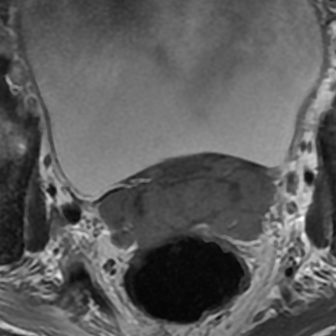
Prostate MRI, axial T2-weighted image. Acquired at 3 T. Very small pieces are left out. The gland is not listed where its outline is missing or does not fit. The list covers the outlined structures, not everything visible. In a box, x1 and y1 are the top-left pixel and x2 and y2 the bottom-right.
The lesion (prostate region, across the midline): box x1=104 y1=165 x2=270 y2=242.